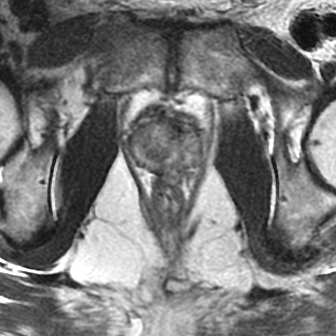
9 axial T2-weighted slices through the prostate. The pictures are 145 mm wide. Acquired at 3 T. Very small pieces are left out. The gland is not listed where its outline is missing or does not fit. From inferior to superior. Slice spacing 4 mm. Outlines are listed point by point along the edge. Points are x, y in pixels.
Picture 1, apex. The prostate is at outline 151,101 195,109 208,123 207,166 183,194 160,193 126,157 125,125. The lesion is in the left side of the gland, crossing the midline, at outline 157,105 173,106 196,116 201,122 203,135 201,165 180,188 168,188 162,185 159,180 160,173 174,163 178,146 175,133 167,126 159,123 141,128 134,126 136,117 142,110.
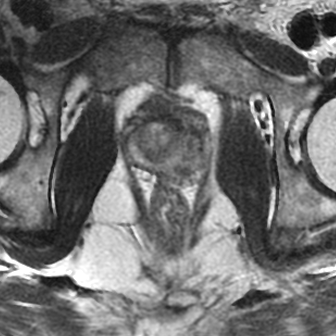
Picture 2, mid-gland. The prostate is at outline 147,92 164,92 216,112 218,159 206,180 174,187 127,156 120,130 131,107. The lesion is in the left side of the gland, crossing the midline, at outline 150,95 164,97 174,104 205,110 211,116 214,125 213,156 208,168 198,178 182,181 175,179 171,173 182,154 181,129 178,124 171,121 154,121 140,127 130,126 137,109.
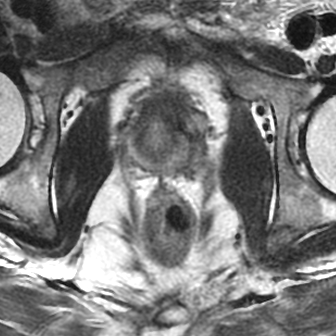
Picture 3, mid-gland. Prostate: outline 167,85 188,91 215,115 212,166 198,184 142,172 117,150 116,130 128,105 142,93. The lesion is in the left side of the gland, crossing the midline, at outline 155,95 189,98 211,119 207,136 206,164 195,179 185,179 179,175 189,142 187,135 169,120 141,116 142,103.
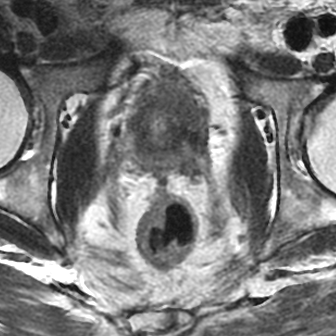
Picture 4, mid-gland. The prostate is at outline 167,69 192,77 216,109 218,148 202,182 140,178 119,161 122,125 141,84. The lesion is in the left side of the gland, crossing the midline, at outline 163,82 182,84 212,118 209,153 200,162 201,171 191,177 149,171 138,164 138,152 143,146 158,145 169,150 181,136 177,120 165,111 154,109 150,103 151,89.
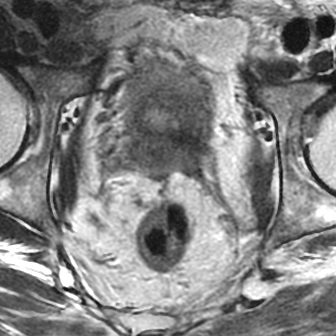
Picture 5, mid-gland. Position of the prostate: outline 172,76 198,82 215,99 220,134 211,171 199,179 135,181 115,162 123,120 141,96. The lesion is in the gland on both sides of the midline, at outline 162,86 175,87 213,115 213,134 200,154 204,167 199,173 149,178 131,162 130,147 138,135 159,130 173,137 179,131 175,114 156,98.
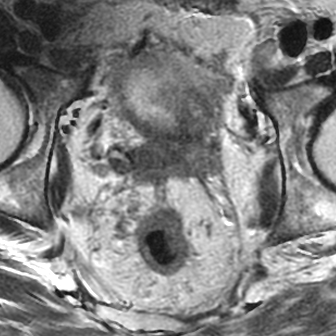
Picture 6. The lesion lies in the prostate region, across the midline: outline 188,134 206,136 220,147 226,156 222,175 157,183 138,179 125,164 134,143.
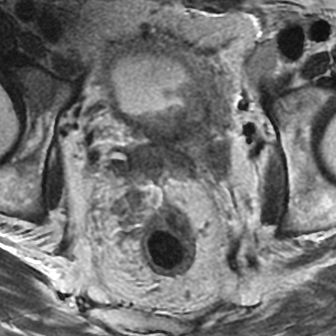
Picture 7. The lesion lies in the prostate region, across the midline, in 3 parts on this slice: outline 135,142 182,146 195,157 194,176 184,182 143,179 126,161 127,148; outline 193,94 204,97 210,111 205,134 194,140 163,141 144,132 144,121 181,112; outline 216,133 226,133 233,144 232,166 224,184 213,181 207,163 206,145.
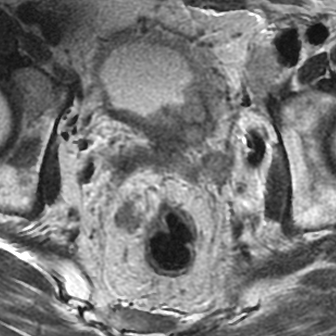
Picture 8. The lesion lies in the prostate region, mostly left of the midline, in 2 parts on this slice: outline 189,101 206,102 217,112 212,143 181,156 153,153 142,135 146,121 167,117; outline 207,153 231,155 231,176 222,185 207,183 198,172 198,162.
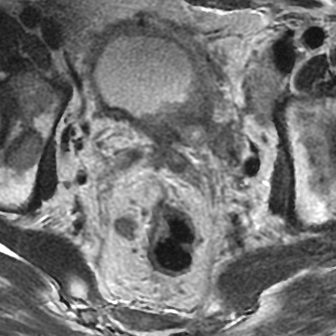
Picture 9. The lesion lies in the prostate region, mostly left of the midline: outline 197,90 215,94 214,117 227,120 236,129 239,156 233,161 221,160 180,145 178,147 186,160 184,175 152,167 150,155 154,142 141,126 142,119 181,106.
- Largest cross-section: about 42 x 48 mm (transverse x anteroposterior).
- The lesion is in the prostate region, mostly left of the midline, on pictures 1 to 9, about 26 mL.
- Outlined periprostatic fat: about 21 mL, or 0.5 times the gland's volume.